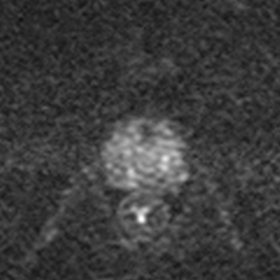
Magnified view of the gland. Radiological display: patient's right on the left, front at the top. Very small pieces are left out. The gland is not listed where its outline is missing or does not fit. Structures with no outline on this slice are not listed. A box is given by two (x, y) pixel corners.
- Prostate MRI, high b-value DWI (b = 1500).
- Position of the prostate gland: box (95, 111)-(200, 200).
- No lesion is outlined on this slice.